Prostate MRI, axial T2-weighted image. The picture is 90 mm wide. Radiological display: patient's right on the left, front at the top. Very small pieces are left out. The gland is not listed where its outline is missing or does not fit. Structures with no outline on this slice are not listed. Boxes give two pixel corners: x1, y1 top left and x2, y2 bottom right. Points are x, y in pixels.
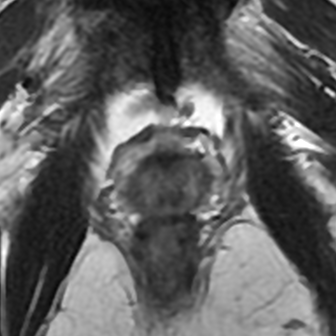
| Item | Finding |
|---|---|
| Prostate gland | box x1=102 y1=127 x2=231 y2=228 |
| Central gland | (165, 184) |
| Periprostatic adipose tissue | (130, 107); anterior to and on both sides of the gland |
| Lesion | none outlined |
| Central gland share | about 45% of the gland's area |